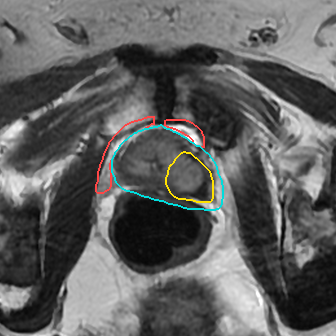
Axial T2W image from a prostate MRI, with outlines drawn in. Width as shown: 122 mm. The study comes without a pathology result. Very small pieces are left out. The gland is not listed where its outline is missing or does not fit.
- The red line outlines the periprostatic adipose tissue.
- Cyan: the prostate gland.
- Yellow: a lesion in the left posterior gland.
Level: mid-gland.